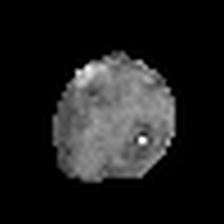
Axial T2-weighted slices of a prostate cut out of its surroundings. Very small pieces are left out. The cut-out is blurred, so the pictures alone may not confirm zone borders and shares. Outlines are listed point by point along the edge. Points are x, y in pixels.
Picture 1. The central gland is at outline 116,50 166,80 176,98 176,135 143,178 81,183 57,168 52,116 76,71.
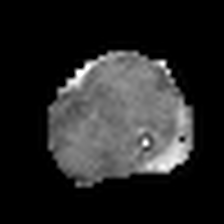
Picture 2. The central gland is at outline 110,51 165,61 184,94 184,135 146,173 78,187 49,150 48,110 86,61.
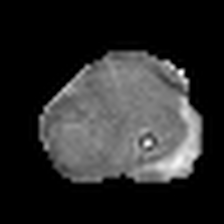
Picture 3. The central gland is at outline 110,50 145,50 185,70 190,137 118,179 72,183 52,167 38,118 85,64.
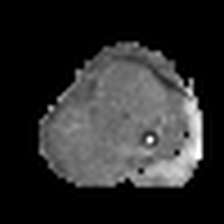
Picture 4. Position of the central gland: outline 119,42 136,42 175,62 189,119 184,149 114,187 78,187 58,177 40,154 39,123 76,71.
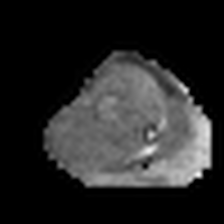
Picture 5. Central gland: outline 115,50 156,60 189,88 194,135 140,170 73,179 48,158 43,130.
The central gland accounts for about 90% of the outlined gland volume. About 10% of the outlined gland is peripheral zone.